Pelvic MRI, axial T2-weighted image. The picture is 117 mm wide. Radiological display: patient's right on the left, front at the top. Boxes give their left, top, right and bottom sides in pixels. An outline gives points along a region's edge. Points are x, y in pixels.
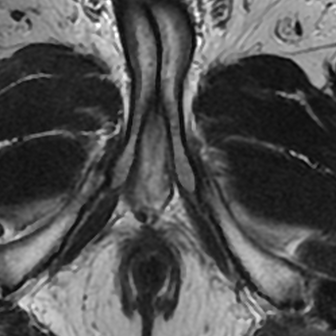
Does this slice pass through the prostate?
The prostate is not on this slice. The slice is inferior to the prostate apex.